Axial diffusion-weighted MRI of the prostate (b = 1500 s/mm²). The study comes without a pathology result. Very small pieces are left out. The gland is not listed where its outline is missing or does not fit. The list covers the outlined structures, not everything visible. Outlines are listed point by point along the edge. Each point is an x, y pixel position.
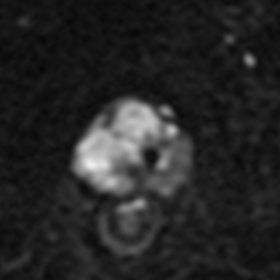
Prostate gland: outline 123,91 155,95 173,117 200,135 200,174 193,189 171,207 151,200 112,200 67,179 67,150 81,122 101,102. The lesion is in the right side of the gland, crossing the midline, at outline 130,98 154,105 159,127 142,158 138,179 127,190 102,190 71,169 70,158 91,123. It takes up about 45% of the gland's cross-section. Relative to the tissue around it, it is markedly hyperintense.